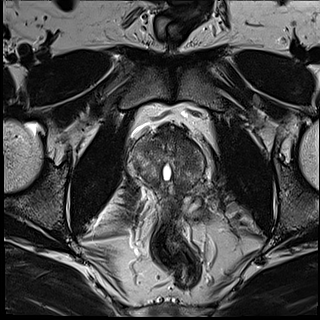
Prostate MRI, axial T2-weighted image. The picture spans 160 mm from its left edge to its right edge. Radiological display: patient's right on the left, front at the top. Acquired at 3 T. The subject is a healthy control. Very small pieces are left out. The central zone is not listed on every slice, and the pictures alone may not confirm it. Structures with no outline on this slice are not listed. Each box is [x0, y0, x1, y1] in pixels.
Peripheral zone: right part box [132, 132, 159, 185]; left part box [176, 146, 205, 191]. Transition zone (TZ): box [147, 135, 192, 165]. Position of the anterior fibromuscular stroma (AFMS): box [156, 127, 183, 136]. On this slice the prostate is 37 mm wide and 34 mm front to back. About 35% of the gland's area here is transition zone.